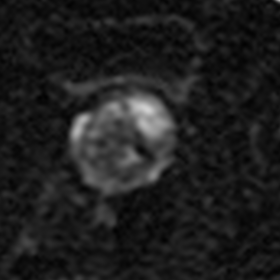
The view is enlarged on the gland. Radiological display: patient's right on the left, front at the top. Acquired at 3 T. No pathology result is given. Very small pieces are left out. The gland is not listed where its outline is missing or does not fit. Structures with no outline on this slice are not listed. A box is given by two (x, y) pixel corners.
DWI of the prostate at b = 1500 s/mm², axial slice. Prostate: box (68, 76)-(198, 187). The lesion lies in the left side of the gland, crossing the midline: box (118, 86)-(182, 148). It takes up about 25% of the gland's cross-section. Relative to the tissue around it, it is markedly hyperintense.